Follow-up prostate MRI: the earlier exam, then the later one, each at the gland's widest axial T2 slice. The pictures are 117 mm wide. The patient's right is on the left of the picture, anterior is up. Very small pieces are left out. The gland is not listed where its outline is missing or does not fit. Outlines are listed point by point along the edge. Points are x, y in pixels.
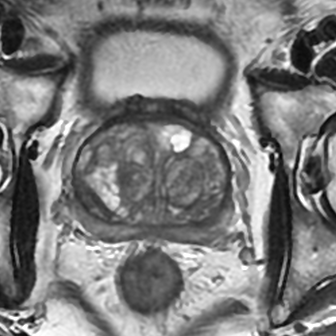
Position of the prostate gland: outline 152,98 196,107 236,138 235,219 219,247 101,243 65,205 64,149 77,127 126,100.
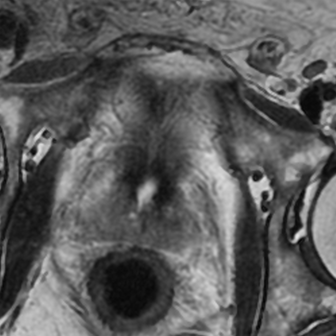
Position of the prostate gland: outline 132,138 181,150 201,175 219,205 217,265 179,266 139,250 85,258 67,242 55,216 62,193 104,150.
Findings: The gland's cross-section is smaller on the later exam: 60 x 52 mm, then 57 x 44 mm (transverse x anteroposterior).